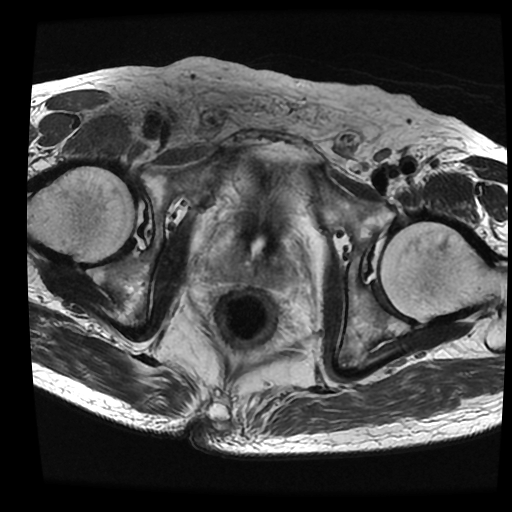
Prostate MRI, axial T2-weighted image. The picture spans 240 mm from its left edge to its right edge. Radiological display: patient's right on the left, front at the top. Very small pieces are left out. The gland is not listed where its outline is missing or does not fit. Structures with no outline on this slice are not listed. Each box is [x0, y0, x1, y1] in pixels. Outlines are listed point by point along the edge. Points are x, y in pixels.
{"prostate gland": "box [191, 207, 313, 301]", "central gland": "box [209, 212, 299, 293]", "periprostatic fat": "outline 242,166 250,166 255,172 255,181 246,201 213,223 201,241 190,248 189,239 194,223 203,211 216,201 223,181; outline 301,177 310,177 316,187 313,218 322,231 328,248 329,283 321,314 318,314 316,291 311,279 311,251 298,224 291,216 292,183; anterior to and on both sides of the gland; 6 mm thick in the anterior midline", "lesion": "none outlined", "gland size": "57 x 44 mm (transverse x anteroposterior)", "central gland share": "about 60% of the gland's area"}